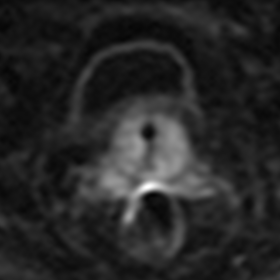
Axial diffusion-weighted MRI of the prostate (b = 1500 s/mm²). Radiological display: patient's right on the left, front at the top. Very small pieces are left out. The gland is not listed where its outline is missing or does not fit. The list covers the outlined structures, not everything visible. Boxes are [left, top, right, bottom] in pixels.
Findings: The prostate gland is at box [111, 107, 203, 182]. No lesion is outlined on this slice.